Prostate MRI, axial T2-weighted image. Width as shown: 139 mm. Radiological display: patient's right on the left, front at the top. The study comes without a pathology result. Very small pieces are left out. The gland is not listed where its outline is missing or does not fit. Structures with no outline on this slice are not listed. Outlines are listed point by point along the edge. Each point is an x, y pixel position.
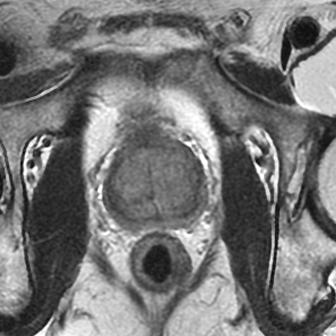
This slice is at the mid-gland. The prostate gland is at outline (141, 132) (176, 140) (205, 169) (207, 206) (182, 230) (145, 233) (130, 227) (109, 200) (105, 180) (110, 159) (125, 141). The periprostatic fat appears in 2 pieces: outline (118, 81) (135, 83) (132, 108) (114, 149) (105, 186) (106, 199) (117, 220) (134, 235) (121, 240) (95, 233) (80, 170) (86, 122) (93, 104) (107, 85); outline (163, 84) (175, 86) (190, 96) (204, 111) (214, 128) (220, 148) (222, 189) (221, 223) (215, 232) (203, 235) (187, 232) (190, 223) (206, 205) (206, 177) (200, 159) (160, 123) (153, 110) (154, 97). It lies anterior to and on both sides of the gland. Anterior midline fat thickness: 7 mm. Fat-to-gland area ratio on this slice: about 1.1. This slice has no outlined lesion. The gland measures 42 mm transverse by 41 mm anteroposterior on this slice.